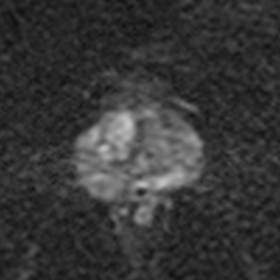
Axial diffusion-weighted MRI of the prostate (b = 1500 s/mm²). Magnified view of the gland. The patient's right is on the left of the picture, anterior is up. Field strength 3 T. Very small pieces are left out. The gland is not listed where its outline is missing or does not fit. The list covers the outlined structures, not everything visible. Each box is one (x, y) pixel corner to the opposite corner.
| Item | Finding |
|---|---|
| Prostate gland | box (74, 103) to (206, 207) |
| Lesion | right anterior gland; box (85, 109) to (141, 162); hyperintense to the adjacent tissue |